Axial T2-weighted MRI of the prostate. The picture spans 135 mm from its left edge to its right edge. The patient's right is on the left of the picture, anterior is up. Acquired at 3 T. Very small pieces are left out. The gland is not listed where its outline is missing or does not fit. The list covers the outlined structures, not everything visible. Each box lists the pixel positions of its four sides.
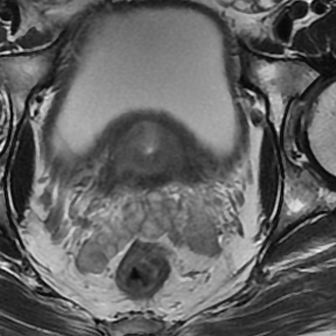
- The slice passes through the prostate at the base.
- Prostate gland: box left=113, top=119, right=188, bottom=182.
- The central gland is at box left=113, top=119, right=188, bottom=182.
- No lesion is outlined on this slice.